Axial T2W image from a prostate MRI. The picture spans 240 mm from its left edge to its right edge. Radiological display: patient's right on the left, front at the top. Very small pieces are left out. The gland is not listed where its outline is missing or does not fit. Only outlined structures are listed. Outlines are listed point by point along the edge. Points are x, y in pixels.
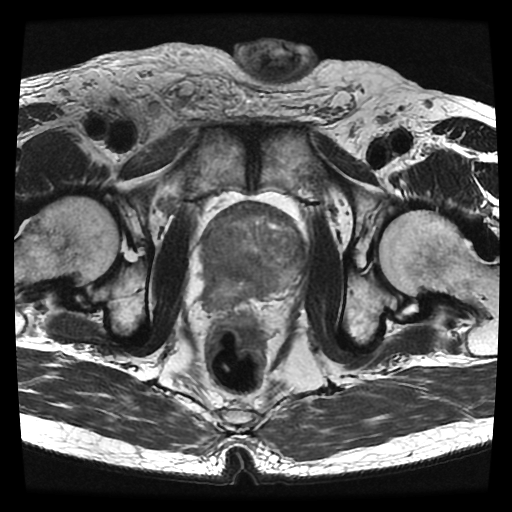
The slice passes through the prostate at the mid-gland. The prostate gland is at outline (247, 200) (295, 219) (304, 253) (299, 278) (278, 295) (207, 314) (202, 308) (204, 231) (229, 205). Central gland: outline (256, 213) (292, 228) (298, 254) (286, 267) (265, 268) (243, 248) (233, 221). Position of the periprostatic fat: outline (238, 191) (251, 194) (282, 192) (298, 198) (306, 215) (309, 249) (306, 248) (299, 223) (290, 215) (265, 203) (252, 200) (242, 200) (234, 203) (222, 212) (203, 233) (200, 244) (201, 273) (199, 281) (201, 295) (194, 305) (184, 310) (183, 287) (190, 257) (190, 237) (200, 212) (208, 203) (222, 194). It lies anterior to and on both sides of the gland, more on the right. In the midline the fat in front of the gland is 3 mm thick. The lesion (right peripheral zone): outline (221, 227) (231, 242) (247, 258) (272, 274) (276, 283) (265, 292) (209, 309) (206, 304) (206, 245) (210, 233). It measures 39 x 32 mm. It takes up about 35% of the gland's cross-section. It is mildly hypointense to the adjacent prostate tissue. About 30% of the gland's area here is central gland.